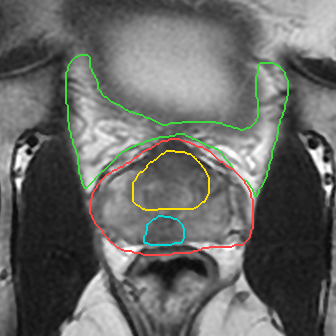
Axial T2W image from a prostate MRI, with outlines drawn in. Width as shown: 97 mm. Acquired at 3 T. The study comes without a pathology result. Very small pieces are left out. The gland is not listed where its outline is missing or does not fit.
The yellow line outlines the central gland. Outlined in green: the periprostatic fat. The red line outlines the prostate gland. Cyan: a lesion in the right posterior peripheral zone, crossing the midline.
Level: mid-gland. The lesion is mildly hypointense to the adjacent prostate tissue. On this slice the prostate is 46 mm wide and 33 mm front to back.